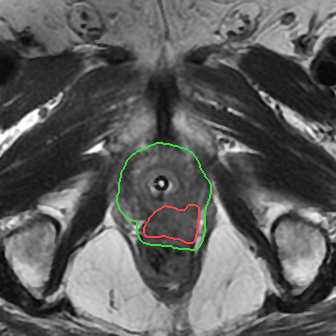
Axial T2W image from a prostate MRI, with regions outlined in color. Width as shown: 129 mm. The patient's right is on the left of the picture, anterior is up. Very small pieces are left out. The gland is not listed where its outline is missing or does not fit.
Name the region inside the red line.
A lesion in the left posterior gland, crossing the midline.
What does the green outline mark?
The prostate.
This slice is at the apex. On this slice the prostate is 35 mm wide and 40 mm front to back.